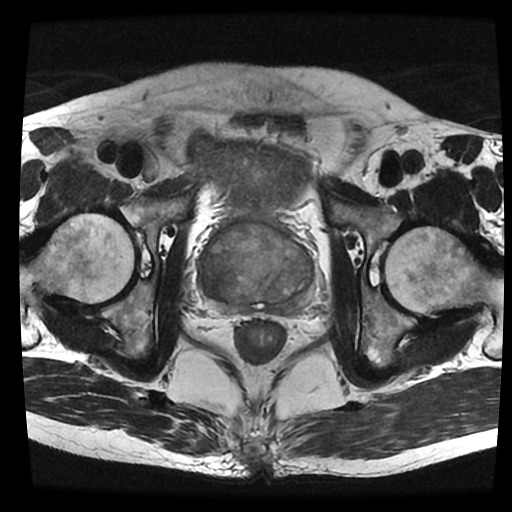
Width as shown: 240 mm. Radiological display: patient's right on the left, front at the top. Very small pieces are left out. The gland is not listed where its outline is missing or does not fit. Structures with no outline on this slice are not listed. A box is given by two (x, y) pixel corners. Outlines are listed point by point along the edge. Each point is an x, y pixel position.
{"study": "Prostate MRI, axial T2-weighted image", "prostate gland": "box (196, 213)-(321, 320)", "central gland": "box (201, 221)-(314, 304)", "periprostatic adipose tissue": "outline (205, 184) (217, 186) (232, 203) (273, 207) (290, 203) (304, 185) (314, 190) (325, 216) (332, 268) (332, 294) (326, 313) (322, 313) (322, 273) (311, 250) (286, 231) (255, 217) (244, 216) (244, 213) (225, 224) (204, 248) (197, 265) (196, 280) (200, 314) (194, 311) (186, 285) (185, 245) (196, 194); anterior to and on both sides of the gland; 7 mm thick in the anterior midline; 0.6 times the gland's area", "lesion": "right central gland; box (203, 253)-(234, 295); 20 x 14 mm; hypointense to the adjacent tissue", "gland size": "59 x 50 mm (transverse x anteroposterior)", "central gland share": "about 75% of the gland's area"}